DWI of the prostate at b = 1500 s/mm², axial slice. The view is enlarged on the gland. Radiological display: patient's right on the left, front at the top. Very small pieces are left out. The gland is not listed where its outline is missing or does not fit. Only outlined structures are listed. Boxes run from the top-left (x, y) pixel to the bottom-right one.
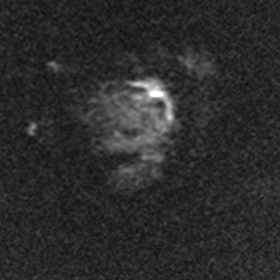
Findings: Prostate: box (78, 70) to (177, 199). The lesion lies in the left anterior gland: box (125, 79) to (172, 124). Relative to the tissue around it, it is markedly hyperintense.